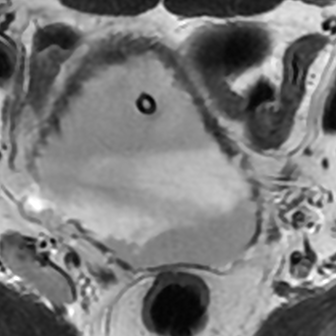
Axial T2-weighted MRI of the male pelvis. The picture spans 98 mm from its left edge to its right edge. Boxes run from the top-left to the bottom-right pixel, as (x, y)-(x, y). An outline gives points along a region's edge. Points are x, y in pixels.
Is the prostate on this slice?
No. The slice is superior to the prostate base.